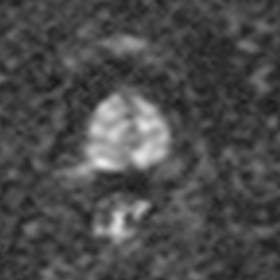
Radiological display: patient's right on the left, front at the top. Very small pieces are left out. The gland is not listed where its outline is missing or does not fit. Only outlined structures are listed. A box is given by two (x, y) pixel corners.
{"study": "Prostate MRI, high b-value DWI (b = 2000)", "prostate": "box (75, 88)-(180, 181)", "lesion": "none outlined"}